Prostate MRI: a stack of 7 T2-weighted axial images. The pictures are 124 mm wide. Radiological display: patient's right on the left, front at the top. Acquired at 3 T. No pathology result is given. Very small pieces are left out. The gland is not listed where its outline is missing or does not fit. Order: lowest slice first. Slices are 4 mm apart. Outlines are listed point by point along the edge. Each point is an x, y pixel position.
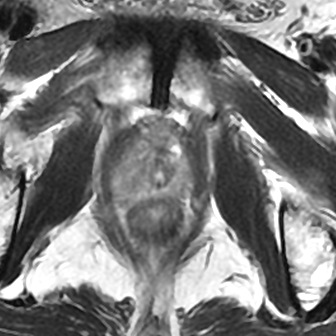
Picture 1, apex. The periprostatic adipose tissue is at outline 133,101 144,101 154,106 167,103 183,106 190,115 190,129 184,130 163,116 146,116 127,123 118,123 117,112 125,104.
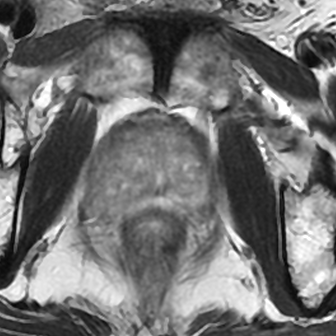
Picture 2, apex. Periprostatic adipose tissue: outline 135,92 166,102 172,108 195,106 210,113 215,118 221,134 220,157 217,160 212,158 208,145 188,122 154,109 135,111 106,128 100,135 93,136 95,115 99,107 111,97.
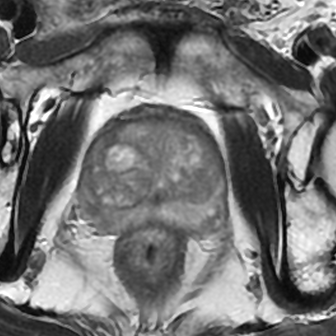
Picture 3, mid-gland. Periprostatic adipose tissue: outline 143,67 158,75 176,76 193,84 206,93 215,105 229,139 236,188 257,234 257,244 248,253 235,255 231,250 227,207 229,191 220,149 211,129 197,114 169,102 143,102 119,113 100,128 82,157 70,210 61,225 52,223 49,207 56,185 76,157 87,117 99,95 118,74.
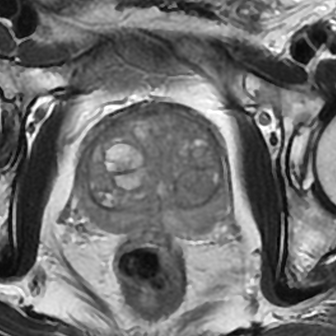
Picture 4, mid-gland. The periprostatic adipose tissue is at outline 174,79 207,81 224,94 243,139 245,177 262,223 263,245 254,249 242,239 207,245 227,228 234,216 229,156 222,138 198,115 168,106 129,108 105,121 87,138 63,210 67,222 86,238 50,242 43,233 43,213 58,161 59,136 68,115 100,93 139,89.
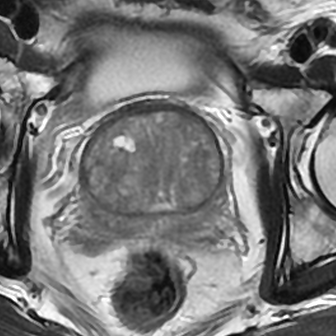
Picture 5, mid-gland. The periprostatic adipose tissue is at outline 147,90 189,92 249,115 258,157 258,247 252,255 244,252 236,231 224,165 216,146 205,128 183,113 131,113 99,127 82,154 70,204 52,218 44,211 40,197 44,167 63,135 84,113.
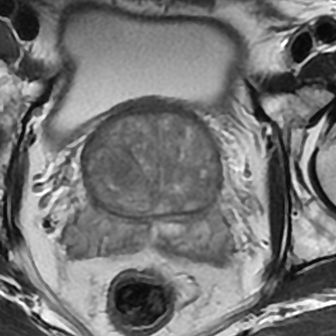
Picture 6, base. The lesion (right posterior gland): outline 124,148 141,168 142,185 133,193 109,192 100,176 103,163.
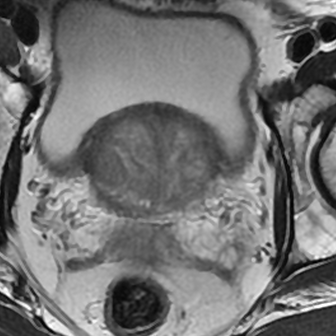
Picture 7, base. The lesion is in the right side of the gland, at outline 101,142 115,144 123,154 127,173 118,186 107,186 91,173 91,154.
Summary: The gland measures 58 x 50 x 28 mm (transverse x anteroposterior x craniocaudal), with an outlined volume of about 50 mL. The lesion: right side of the gland, base, outlined on pictures 6 to 7, about 1.4 mL. Outlined periprostatic adipose tissue: about 17 mL, or 0.3 times the gland's volume.